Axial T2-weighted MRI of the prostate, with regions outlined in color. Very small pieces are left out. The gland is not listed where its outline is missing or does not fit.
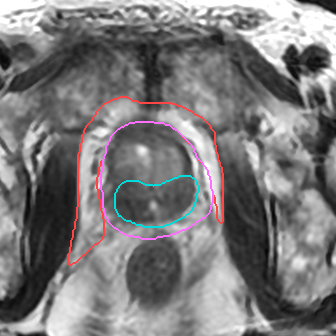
Outlines: The red line outlines the periprostatic fat. Outlined in magenta: the prostate. The cyan line outlines a lesion in the posterior gland on both sides of the midline.
The slice passes through the prostate at the mid-gland. The lesion is hypointense to the adjacent prostate tissue.